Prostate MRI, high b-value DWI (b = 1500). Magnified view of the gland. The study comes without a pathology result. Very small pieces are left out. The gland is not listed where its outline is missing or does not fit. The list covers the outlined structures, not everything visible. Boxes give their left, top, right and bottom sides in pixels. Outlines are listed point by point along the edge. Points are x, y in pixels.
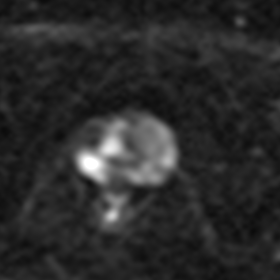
Findings: Prostate gland: box left=69, top=111, right=182, bottom=187. The lesion is in the right side of the gland, at outline (116, 119) (129, 124) (129, 155) (113, 161) (110, 174) (97, 179) (77, 167) (77, 154) (90, 152) (102, 140) (107, 124). Relative to the tissue around it, it is markedly hyperintense.